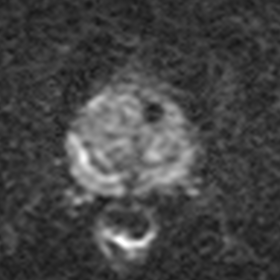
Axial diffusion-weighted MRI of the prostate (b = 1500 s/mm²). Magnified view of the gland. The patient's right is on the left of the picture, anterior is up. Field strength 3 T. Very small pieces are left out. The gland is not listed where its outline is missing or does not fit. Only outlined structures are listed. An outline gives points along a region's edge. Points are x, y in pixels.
Prostate gland: outline (109, 84) (154, 84) (172, 96) (187, 129) (201, 146) (201, 168) (192, 180) (146, 198) (99, 198) (74, 183) (67, 169) (67, 116). No lesion is outlined on this slice.